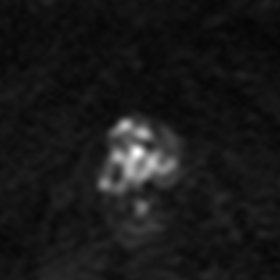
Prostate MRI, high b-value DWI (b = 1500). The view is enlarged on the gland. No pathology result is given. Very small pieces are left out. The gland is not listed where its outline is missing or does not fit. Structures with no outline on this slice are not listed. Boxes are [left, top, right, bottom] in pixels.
Prostate: box [92, 113, 182, 196]. The lesion (gland on both sides of the midline): box [99, 127, 171, 188]. It occupies about 55% of the gland on this slice.